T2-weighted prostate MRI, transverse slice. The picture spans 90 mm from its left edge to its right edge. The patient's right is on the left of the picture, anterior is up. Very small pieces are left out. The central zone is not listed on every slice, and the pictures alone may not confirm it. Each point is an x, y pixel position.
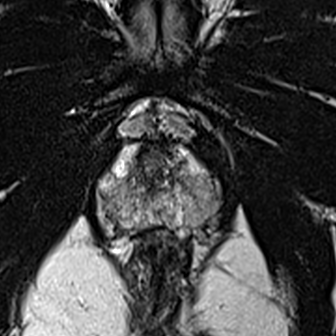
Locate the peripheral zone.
(196, 198).
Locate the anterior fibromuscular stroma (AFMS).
(143, 139).
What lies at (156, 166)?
The transition zone.